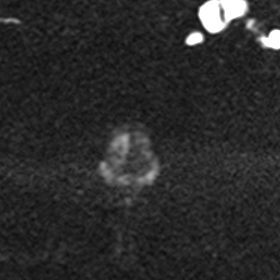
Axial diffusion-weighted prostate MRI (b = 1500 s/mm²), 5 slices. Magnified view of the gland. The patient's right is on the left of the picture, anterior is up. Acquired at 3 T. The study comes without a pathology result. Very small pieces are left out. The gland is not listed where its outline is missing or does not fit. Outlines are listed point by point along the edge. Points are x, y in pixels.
Picture 1. Position of the prostate: outline 125,122 147,122 153,126 165,160 165,175 152,191 109,192 102,187 96,176 96,151 111,129.
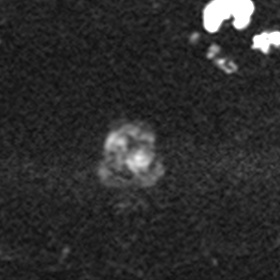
Picture 2. Prostate: outline 134,117 148,117 161,129 163,154 170,163 172,179 150,192 111,191 96,174 98,149 109,129 117,121. The lesion is in the left side of the gland, at outline 137,145 150,145 155,152 155,170 151,176 136,178 130,176 124,168 126,150.
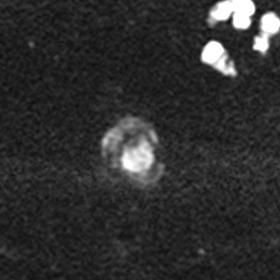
Picture 3. The prostate is at outline 124,111 149,115 163,135 163,156 168,163 168,181 157,194 137,194 117,187 109,179 100,161 96,148 98,132 113,117. The lesion lies in the left side of the gland, crossing the midline: outline 139,134 148,134 153,139 155,165 146,174 132,174 120,166 118,156 122,147 126,143 133,143.
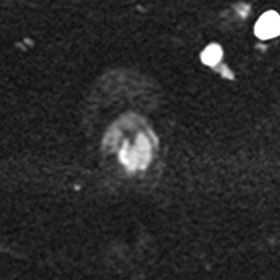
Picture 4. The prostate is at outline 99,67 140,69 166,82 174,94 174,133 166,172 164,178 147,191 133,194 112,189 89,164 76,137 72,120 74,99. The lesion lies in the left posterior gland: outline 141,130 146,130 150,138 153,167 144,174 128,174 120,162 120,144 124,136 132,137.
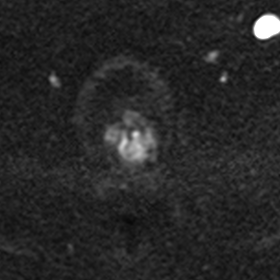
Picture 5. Prostate: outline 109,54 128,54 161,64 176,83 181,95 181,126 174,164 164,174 144,185 110,187 102,181 93,172 76,129 76,97 80,80 96,62. The lesion lies in the prostate region, mostly left of the midline: outline 137,119 150,121 159,128 161,148 155,161 142,165 123,165 117,154 117,132 121,126.
Summary: The prostate has its largest area on picture 5. The lesion: left posterior gland, crossing the midline, outlined on pictures 2 to 5, largest on picture 5; markedly hyperintense to the adjacent tissue on picture 5.